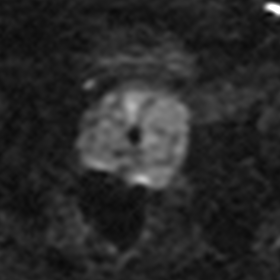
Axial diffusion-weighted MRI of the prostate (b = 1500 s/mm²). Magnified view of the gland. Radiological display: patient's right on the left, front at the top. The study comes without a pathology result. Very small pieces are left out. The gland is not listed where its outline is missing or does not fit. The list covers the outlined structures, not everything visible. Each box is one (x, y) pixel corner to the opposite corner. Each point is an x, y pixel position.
Findings: Prostate gland: box (69, 63) to (196, 194). The lesion is in the anterior gland on both sides of the midline, at (133, 103).